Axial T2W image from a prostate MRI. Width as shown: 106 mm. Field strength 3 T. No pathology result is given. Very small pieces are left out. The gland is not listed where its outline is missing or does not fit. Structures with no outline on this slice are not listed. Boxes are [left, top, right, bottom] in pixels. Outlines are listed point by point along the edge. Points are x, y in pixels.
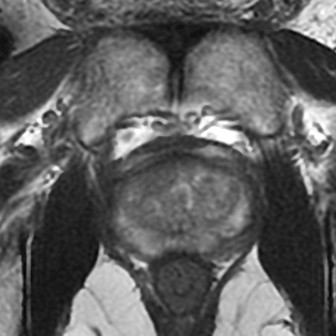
{"level": "mid-gland", "prostate": "box [109, 145, 253, 255]", "central gland": "box [121, 163, 237, 233]", "periprostatic adipose tissue": "outline 175,99 210,102 238,120 261,149 248,154 197,136 180,135 150,141 124,161 111,157 111,135 123,117 145,105; anterior to the gland; 11 mm thick in the anterior midline; 0.4 times the gland's area", "lesion": "right anterior gland, crossing the midline; outline 167,150 199,151 203,155 203,162 165,163 133,181 121,180 121,171 126,166 151,154; 27 x 7 mm; hypointense to the adjacent tissue", "gland size": "45 x 35 mm (transverse x anteroposterior)"}